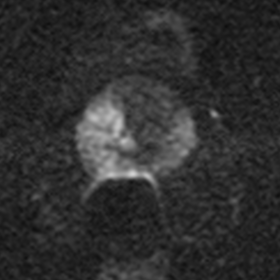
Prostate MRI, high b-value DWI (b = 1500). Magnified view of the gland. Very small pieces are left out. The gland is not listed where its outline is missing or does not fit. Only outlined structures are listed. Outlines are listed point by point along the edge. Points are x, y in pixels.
{"prostate": "outline 127,73 169,78 181,85 195,102 202,120 200,151 190,169 176,179 138,184 111,177 91,177 83,174 69,156 69,127 80,102 92,90", "lesion": "right side of the gland; outline 101,99 126,109 124,118 135,131 133,151 81,147 80,123; markedly hyperintense to the adjacent tissue"}